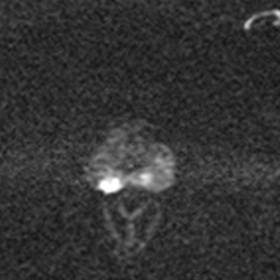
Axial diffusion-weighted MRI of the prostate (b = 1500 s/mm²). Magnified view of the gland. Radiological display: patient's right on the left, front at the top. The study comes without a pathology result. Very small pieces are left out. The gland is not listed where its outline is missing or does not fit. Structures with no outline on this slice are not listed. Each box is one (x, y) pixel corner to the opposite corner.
Findings: Prostate: box (87, 126) to (179, 197). The lesion (posterior gland on both sides of the midline): box (94, 152) to (175, 193). It occupies about 40% of the gland on this slice. Relative to the tissue around it, it is markedly hyperintense.